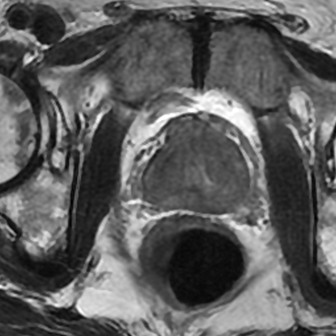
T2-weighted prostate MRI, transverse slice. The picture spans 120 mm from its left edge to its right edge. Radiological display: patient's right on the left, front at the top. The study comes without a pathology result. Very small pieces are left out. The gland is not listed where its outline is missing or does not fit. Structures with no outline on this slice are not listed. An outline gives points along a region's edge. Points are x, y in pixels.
This slice is at the mid-gland. Position of the prostate: outline 200,111 230,120 259,155 260,201 251,220 151,211 134,197 132,169 146,142 172,120. Position of the periprostatic adipose tissue: outline 167,83 190,83 199,91 204,91 209,87 222,87 248,105 259,124 269,159 272,191 270,221 258,220 260,161 257,152 238,127 213,112 201,111 198,114 183,115 149,140 139,153 132,170 131,199 119,196 115,180 119,144 133,114 143,100 153,90. It is outlined anterior to and on both sides of the prostate. In the midline the fat in front of the gland is 9 mm thick. The lesion is in the gland on both sides of the midline, in 2 parts on this slice, at outline 172,140 187,147 183,191 159,203 147,202 144,183 148,160; outline 200,132 221,138 229,135 244,153 244,165 216,190 206,186 201,158 191,149. It takes up about 35% of the gland's cross-section. Relative to the tissue around it, it is mildly hypointense.